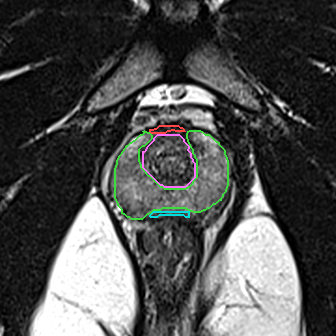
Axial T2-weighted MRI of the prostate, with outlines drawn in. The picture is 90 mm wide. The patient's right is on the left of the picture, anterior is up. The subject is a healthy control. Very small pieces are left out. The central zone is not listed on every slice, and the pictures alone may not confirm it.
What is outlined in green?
The peripheral zone.
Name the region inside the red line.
The anterior fibromuscular stroma.
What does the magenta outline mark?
The transition zone (TZ).
The gland measures 31 mm transverse by 26 mm anteroposterior on this slice. About 25% of the gland's area here is transition zone. The peripheral zone has higher T2 signal than the transition zone.